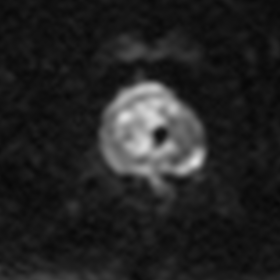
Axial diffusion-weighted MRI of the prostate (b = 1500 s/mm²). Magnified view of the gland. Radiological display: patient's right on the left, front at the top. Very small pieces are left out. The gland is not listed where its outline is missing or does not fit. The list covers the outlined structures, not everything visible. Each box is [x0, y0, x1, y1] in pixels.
- Position of the prostate gland: box [80, 73, 220, 195].
- The lesion (gland on both sides of the midline): box [94, 80, 209, 180]. It takes up about 60% of the gland's cross-section.